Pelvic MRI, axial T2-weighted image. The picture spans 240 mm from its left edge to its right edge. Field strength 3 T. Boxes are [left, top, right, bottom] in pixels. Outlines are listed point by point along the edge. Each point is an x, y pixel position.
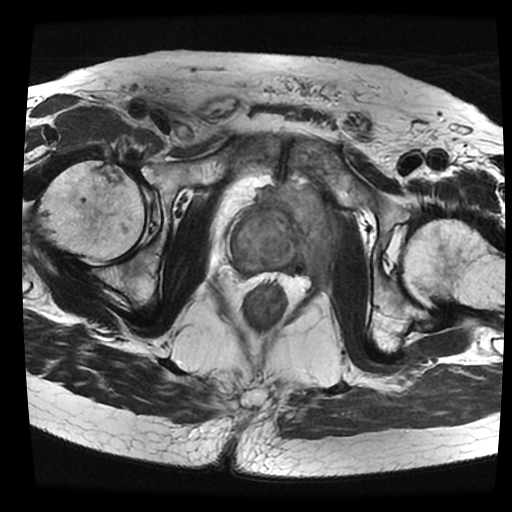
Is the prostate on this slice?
Yes.
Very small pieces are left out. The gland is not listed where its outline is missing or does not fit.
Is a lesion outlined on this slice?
Yes, one.
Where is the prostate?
Outline 288,181 312,185 326,202 331,249 323,283 305,279 297,258 284,273 272,277 236,272 226,261 233,214 259,202 270,187.
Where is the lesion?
Outline 288,185 309,189 322,205 327,245 325,266 319,276 307,270 292,228 283,213 271,203 271,195.
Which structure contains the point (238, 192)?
The periprostatic adipose tissue.
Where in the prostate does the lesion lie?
In the left side of the gland.
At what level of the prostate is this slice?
Mid-gland.